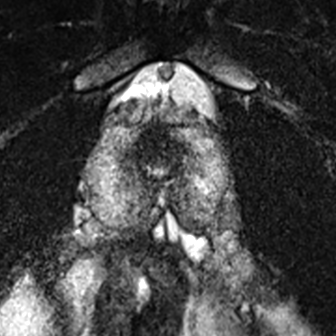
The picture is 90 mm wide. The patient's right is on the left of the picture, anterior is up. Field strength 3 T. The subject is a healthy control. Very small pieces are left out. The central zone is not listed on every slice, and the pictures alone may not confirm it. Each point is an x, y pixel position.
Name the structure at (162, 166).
The transition zone.
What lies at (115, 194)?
The peripheral zone (PZ).
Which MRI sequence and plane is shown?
Prostate MRI, axial T2-weighted image.
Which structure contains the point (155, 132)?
The anterior fibromuscular stroma.